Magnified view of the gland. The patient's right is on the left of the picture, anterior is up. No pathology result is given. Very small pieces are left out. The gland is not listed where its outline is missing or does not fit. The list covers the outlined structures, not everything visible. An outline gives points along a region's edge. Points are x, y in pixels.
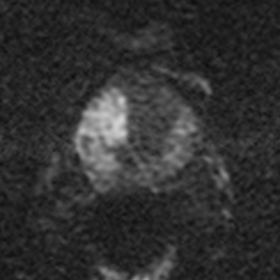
Findings: Axial diffusion-weighted MRI of the prostate (b = 1500 s/mm²). Position of the prostate: outline 136,67 156,67 177,90 200,124 204,156 199,170 172,188 142,197 106,197 92,188 73,163 69,149 69,111 101,76 115,76. The lesion (right side of the gland): outline 106,85 119,85 128,92 135,117 135,142 130,149 111,149 103,142 76,140 76,120 81,110 90,97. It is markedly hyperintense to the adjacent prostate tissue.